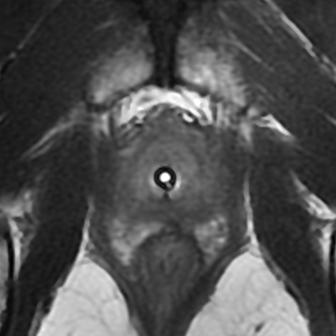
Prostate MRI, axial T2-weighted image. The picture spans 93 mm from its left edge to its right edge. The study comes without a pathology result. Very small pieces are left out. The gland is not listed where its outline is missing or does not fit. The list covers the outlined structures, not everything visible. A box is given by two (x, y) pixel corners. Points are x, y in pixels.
Level: apex. The prostate gland is at box (103, 112)-(246, 227). Central gland: (170, 167). The periprostatic adipose tissue is at (131, 109). It is outlined anterior to the prostate. The lesion lies in the right posterior peripheral zone: (124, 187). Size on this slice: 18 x 8 mm. It is mildly hypointense to the adjacent prostate tissue. On this slice the prostate is 39 mm wide and 32 mm front to back.